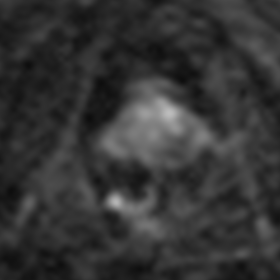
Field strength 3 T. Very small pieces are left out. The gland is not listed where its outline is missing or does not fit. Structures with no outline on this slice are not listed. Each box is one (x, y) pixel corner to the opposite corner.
- Prostate MRI, high b-value DWI (b = 1500).
- The prostate gland is at box (92, 85) to (208, 173).
- No lesion is outlined on this slice.